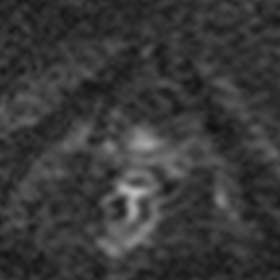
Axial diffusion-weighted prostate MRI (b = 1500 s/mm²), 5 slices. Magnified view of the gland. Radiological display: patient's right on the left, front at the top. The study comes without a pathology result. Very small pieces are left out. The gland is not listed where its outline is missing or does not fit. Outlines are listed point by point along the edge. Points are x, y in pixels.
Picture 1. Position of the prostate: outline 124,95 181,109 185,145 168,170 134,171 114,157 109,131.
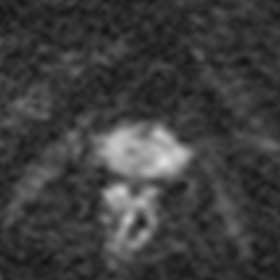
Picture 2. Position of the prostate: outline 118,111 145,111 175,123 200,147 195,181 135,185 100,170 91,160 91,140 99,121.
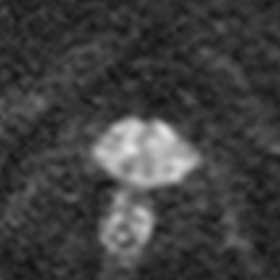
Picture 3. Prostate: outline 116,107 153,111 183,127 207,151 207,169 187,185 143,185 96,165 87,156 87,137 100,115.
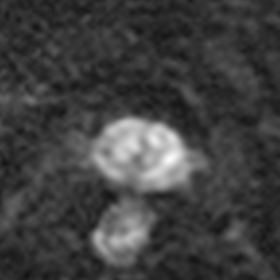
Picture 4. Prostate: outline 104,92 140,96 180,116 204,150 199,177 179,189 120,189 100,181 87,164 87,133.
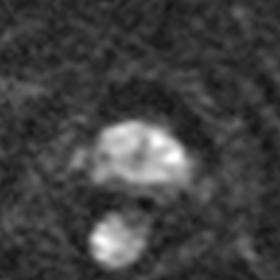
Picture 5. The prostate is at outline 116,92 155,92 184,101 208,144 208,176 198,193 97,193 75,176 68,148 91,113.
The gland's cross-section is largest on picture 5. No lesion is outlined on any slice.